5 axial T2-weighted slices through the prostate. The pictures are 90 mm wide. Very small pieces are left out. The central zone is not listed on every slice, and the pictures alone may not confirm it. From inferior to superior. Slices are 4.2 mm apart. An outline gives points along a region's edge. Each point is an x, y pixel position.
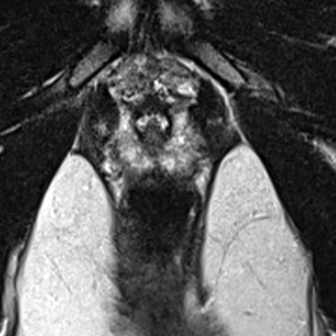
Picture 1. Anterior fibromuscular stroma (AFMS): outline (148, 94) (159, 94) (166, 104) (144, 103).
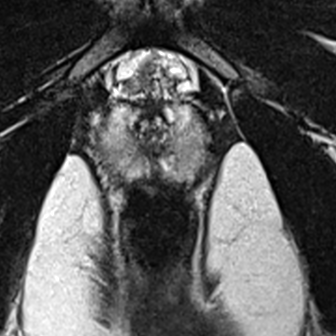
Picture 2. Position of the transition zone (TZ): outline (146, 119) (167, 125) (167, 147) (157, 157) (144, 157) (134, 142) (134, 124).
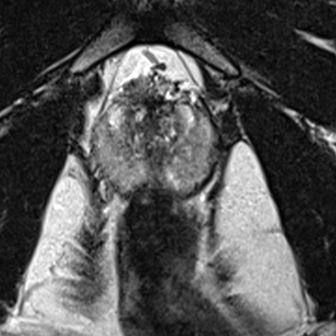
Picture 3. The transition zone (TZ) is at outline (130, 109) (179, 111) (170, 161) (149, 163) (135, 149) (125, 126).
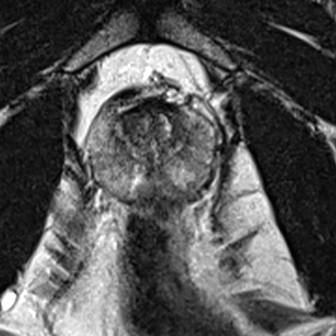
Picture 4. The transition zone (TZ) is at outline (144, 110) (167, 110) (184, 118) (190, 135) (178, 157) (162, 164) (140, 164) (115, 137) (115, 122) (123, 114).
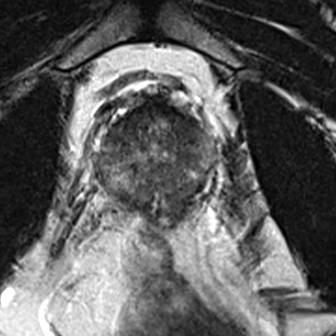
Picture 5. Position of the transition zone (TZ): outline (148, 110) (173, 114) (179, 133) (178, 159) (161, 185) (147, 183) (132, 164) (138, 119).
- Largest cross-section: about 33 x 27 mm (transverse x anteroposterior).
- The transition zone accounts for about 25% of the outlined gland volume.
- About 65% of the outlined gland is peripheral zone.